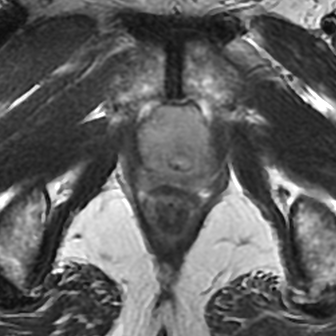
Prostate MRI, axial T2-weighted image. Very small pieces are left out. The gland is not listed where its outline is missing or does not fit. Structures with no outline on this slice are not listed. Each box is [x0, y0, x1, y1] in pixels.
{"level": "apex", "prostate gland": "box [130, 96, 223, 199]", "lesion": "gland on both sides of the midline, in 2 parts on this slice; box [134, 164, 173, 191]; box [138, 102, 212, 159]; about 50% of the gland's cross-section"}